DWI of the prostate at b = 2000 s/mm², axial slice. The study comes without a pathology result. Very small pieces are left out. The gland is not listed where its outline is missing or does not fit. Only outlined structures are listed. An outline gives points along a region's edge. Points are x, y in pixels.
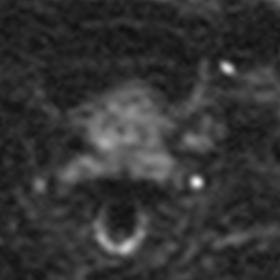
Position of the prostate: outline 142,82 159,86 169,101 168,149 126,169 84,161 75,152 75,121 87,102. This slice has no outlined lesion.